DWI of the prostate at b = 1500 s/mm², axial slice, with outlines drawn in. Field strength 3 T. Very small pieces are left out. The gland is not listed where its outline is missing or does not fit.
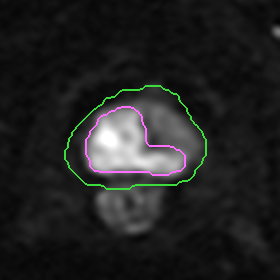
Green: the prostate. The magenta line outlines a lesion in the gland on both sides of the midline.
The lesion is markedly hyperintense to the adjacent prostate tissue.